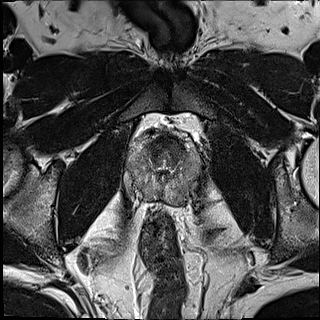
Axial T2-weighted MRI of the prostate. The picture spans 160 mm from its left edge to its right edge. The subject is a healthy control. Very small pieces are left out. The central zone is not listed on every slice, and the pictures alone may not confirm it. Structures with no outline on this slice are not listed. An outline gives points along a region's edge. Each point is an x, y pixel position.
Findings: The peripheral zone lies on both sides: on the right at outline (145, 137) (150, 137) (146, 164) (155, 175) (159, 188) (147, 199) (141, 199) (129, 184) (126, 159) (136, 143); on the left at outline (186, 142) (192, 144) (198, 152) (200, 175) (191, 198) (186, 204) (182, 204) (167, 186) (167, 181) (186, 165) (187, 149) (184, 146). Position of the transition zone (TZ): outline (158, 142) (186, 149) (186, 164) (175, 175) (157, 175) (147, 168) (147, 151). Position of the anterior fibromuscular stroma (AFMS): outline (161, 136) (170, 136) (179, 139) (183, 145) (177, 145) (171, 142) (160, 142) (154, 146) (150, 146) (150, 142) (154, 138). On this slice the prostate is 37 mm wide and 35 mm front to back. The peripheral zone is hyperintense to the transition zone.